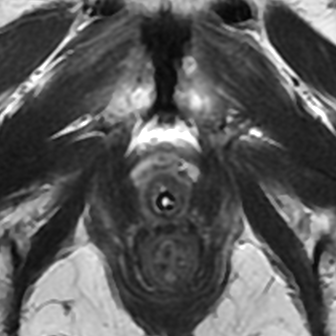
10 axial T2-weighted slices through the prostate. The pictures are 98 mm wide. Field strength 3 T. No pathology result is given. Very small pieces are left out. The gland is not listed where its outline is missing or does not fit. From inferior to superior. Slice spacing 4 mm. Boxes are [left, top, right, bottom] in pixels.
Picture 1, apex. Prostate: box [133, 155, 197, 222].
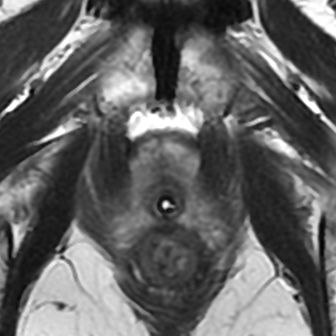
Picture 2, apex. Position of the prostate: box [130, 139, 197, 221].
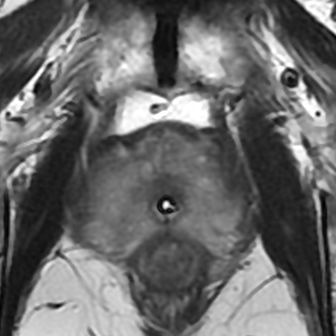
Picture 3, mid-gland. Prostate: box [68, 125, 255, 262]. The lesion is in the right side of the gland, at box [85, 158, 157, 237].
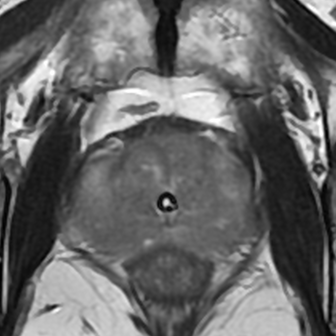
Picture 4, mid-gland. Prostate: box [61, 110, 261, 262].
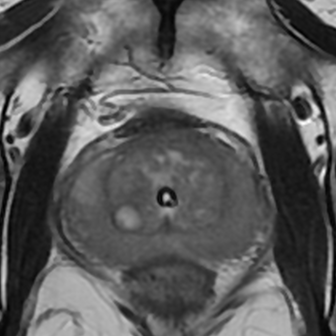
Picture 5, mid-gland. Position of the prostate: box [63, 125, 257, 269].
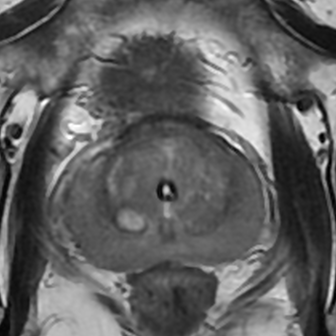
Picture 6, mid-gland. Prostate: box [66, 120, 261, 270].
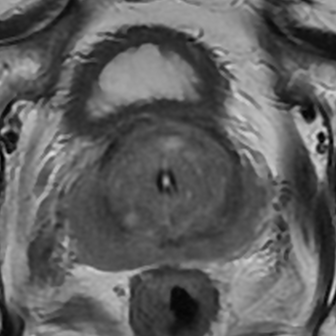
Picture 7, mid-gland. The prostate is at box [66, 115, 260, 275].
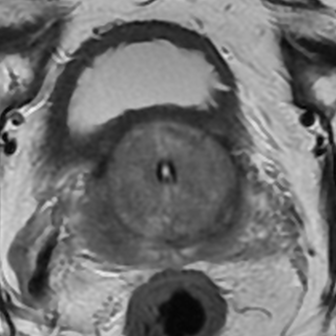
Picture 8, base. Position of the prostate: box [82, 114, 253, 267].
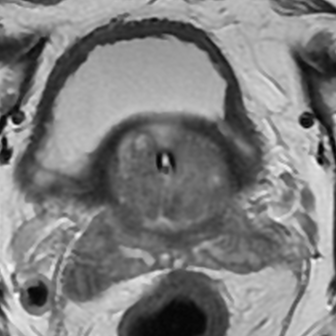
Picture 9, base. The prostate is at box [108, 118, 231, 235].
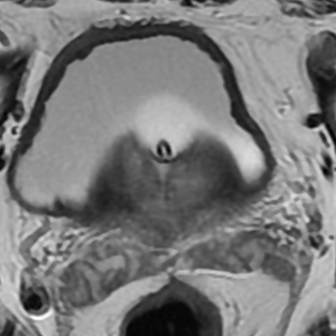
Picture 10, base. The prostate is at box [119, 140, 231, 222].
Prostate: 59 mm transverse, 45 mm anteroposterior, 40 mm craniocaudal; outlined volume about 54 mL. The lesion: right side of the gland, mid-gland, outlined on picture 3 (26 x 20 mm), about 1.5 mL. Outlined periprostatic adipose tissue: about 12 mL, or 0.2 times the gland's volume.